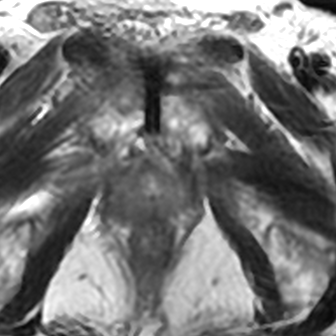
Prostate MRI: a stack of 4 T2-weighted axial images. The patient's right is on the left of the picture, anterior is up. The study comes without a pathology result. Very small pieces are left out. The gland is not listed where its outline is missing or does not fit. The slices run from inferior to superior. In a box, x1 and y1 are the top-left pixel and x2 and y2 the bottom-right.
Picture 1, apex. Position of the prostate: box x1=95 y1=149 x2=195 y2=235. The lesion lies in the right side of the gland: box x1=107 y1=175 x2=153 y2=228.
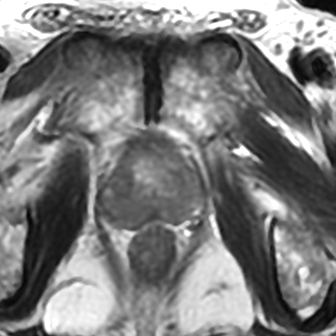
Picture 2, mid-gland. The prostate is at box x1=97 y1=133 x2=203 y2=229. The lesion (right posterior gland, crossing the midline): box x1=105 y1=166 x2=179 y2=222.
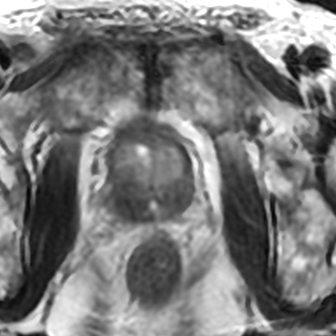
Picture 3, mid-gland. Position of the prostate: box x1=102 y1=123 x2=212 y2=238. The lesion (posterior gland on both sides of the midline): box x1=114 y1=175 x2=200 y2=228.
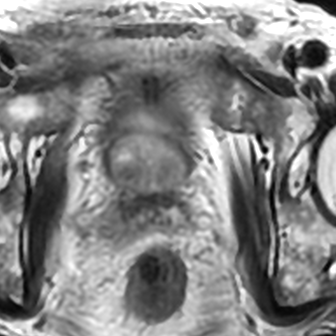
Picture 4, base. The prostate is at box x1=105 y1=126 x2=186 y2=193.
- The gland's cross-section is largest on picture 3.
- The lesion: right posterior gland, crossing the midline, apex to mid-gland, outlined on pictures 1 to 3, largest on picture 3; hypointense to the adjacent tissue on picture 3.